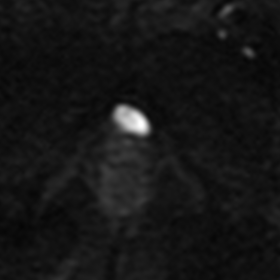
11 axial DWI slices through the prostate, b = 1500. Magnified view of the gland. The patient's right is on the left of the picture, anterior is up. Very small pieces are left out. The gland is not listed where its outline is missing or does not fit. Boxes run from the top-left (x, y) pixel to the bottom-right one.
Picture 1. Prostate gland: box (89, 89) to (165, 174). Lesion 1 is in the anterior gland on both sides of the midline, at box (107, 101) to (156, 140).
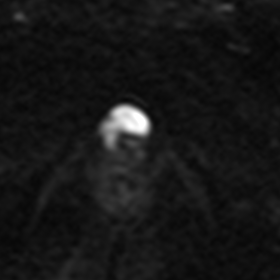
Picture 2. The prostate gland is at box (89, 83) to (168, 168). Lesion 1 lies in the gland on both sides of the midline: box (107, 95) to (156, 140).
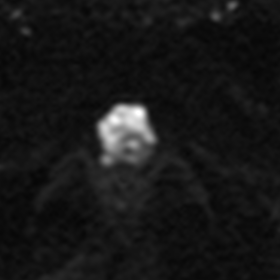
Picture 3. Prostate gland: box (77, 83) to (174, 183). Lesion 1 lies in the gland on both sides of the midline, in 2 parts on this slice: box (89, 140) to (119, 174); box (95, 95) to (162, 147).
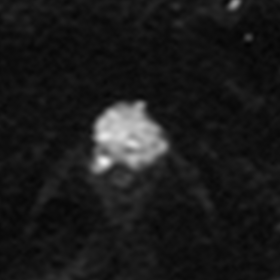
Picture 4. Prostate gland: box (74, 86) to (180, 189). Lesion 1 lies in the right side of the gland: box (83, 98) to (134, 180).
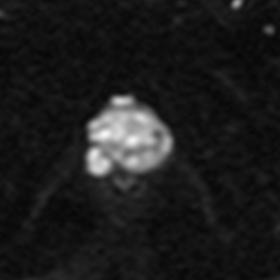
Picture 5. Prostate gland: box (71, 77) to (183, 192). Lesion 1 lies in the right side of the gland: box (77, 84) to (138, 183).
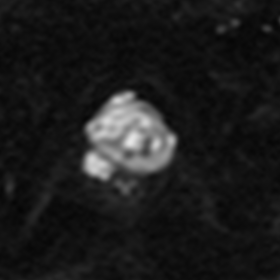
Picture 6. The prostate gland is at box (68, 70) to (183, 198). Lesion 1 lies in the right side of the gland, crossing the midline, in 2 parts on this slice: box (77, 143) to (122, 189); box (86, 83) to (141, 143).
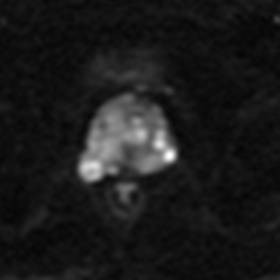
Picture 7. Prostate gland: box (61, 86) to (198, 204). Lesion 1 (right posterior gland): box (71, 143) to (110, 189). Lesion 2 lies in the left side of the gland: box (144, 116) to (186, 171).
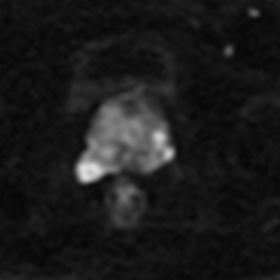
Picture 8. Position of the prostate gland: box (58, 83) to (195, 198). Lesion 1 is in the right posterior gland, at box (68, 147) to (110, 189). Lesion 2 lies in the left side of the gland: box (144, 119) to (180, 171).
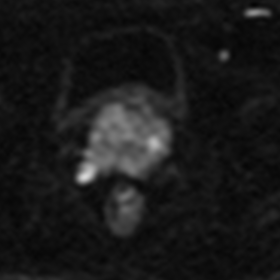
Picture 9. Prostate gland: box (61, 86) to (186, 201). Lesion 1 (right posterior gland): box (71, 147) to (107, 192). Lesion 2 (left side of the gland): box (138, 122) to (174, 168).
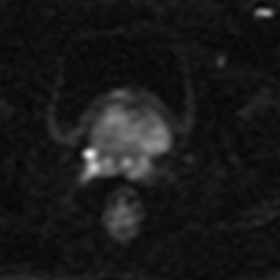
Picture 10. The prostate gland is at box (64, 92) to (177, 198). Lesion 1 is in the right posterior gland, at box (74, 137) to (122, 189).
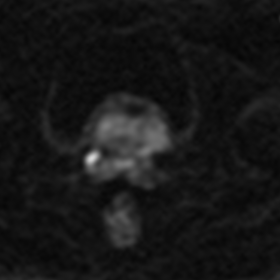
Picture 11. The prostate gland is at box (64, 101) to (180, 195). Lesion 1 (right posterior gland): box (74, 140) to (125, 186).
The prostate has its largest area on picture 7. Lesion 1: right side of the gland, crossing the midline, outlined on pictures 1 to 11, largest on picture 6; hyperintense to the adjacent tissue on picture 6. Lesion 2: left side of the gland, outlined on pictures 7 to 9; hyperintense to the adjacent tissue on picture 7.